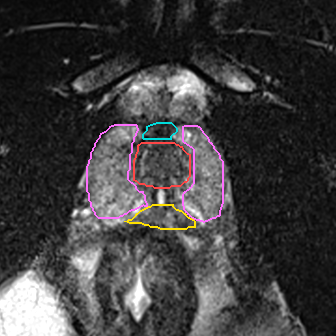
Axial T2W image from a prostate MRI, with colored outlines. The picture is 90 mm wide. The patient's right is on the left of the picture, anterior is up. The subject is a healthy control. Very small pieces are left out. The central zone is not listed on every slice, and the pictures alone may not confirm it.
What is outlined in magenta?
The peripheral zone (PZ).
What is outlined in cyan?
The anterior fibromuscular stroma.
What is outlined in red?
The transition zone (TZ).
About 20% of the gland's area here is transition zone. The peripheral zone is hyperintense to the transition zone.